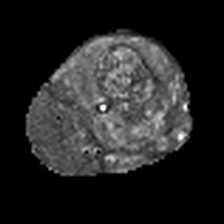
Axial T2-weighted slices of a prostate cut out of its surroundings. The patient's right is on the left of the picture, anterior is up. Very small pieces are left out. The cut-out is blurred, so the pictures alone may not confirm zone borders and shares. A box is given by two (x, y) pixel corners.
Picture 1. Position of the central gland: box (49, 29)-(190, 153).
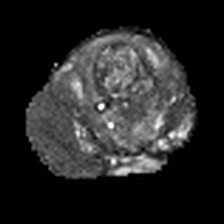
Picture 2. Position of the central gland: box (43, 26)-(187, 156).
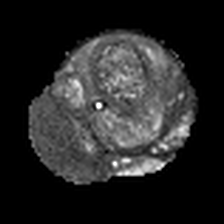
Picture 3. Position of the central gland: box (49, 29)-(187, 156).
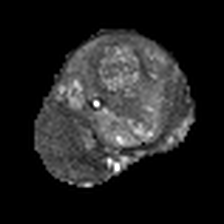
Picture 4. The central gland is at box (49, 29)-(190, 153).
{"central gland": "about 70% of the outlined gland", "peripheral zone": "about 30% of the outlined gland"}